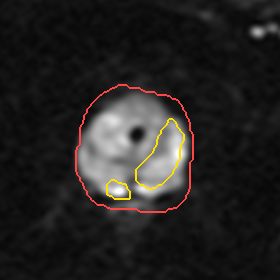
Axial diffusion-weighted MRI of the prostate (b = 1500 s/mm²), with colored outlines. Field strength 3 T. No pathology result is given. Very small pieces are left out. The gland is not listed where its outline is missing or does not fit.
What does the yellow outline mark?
A lesion in the left side of the gland, in 2 parts on this slice, not all on that side.
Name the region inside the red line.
The prostate gland.
The lesion is hyperintense to the adjacent prostate tissue.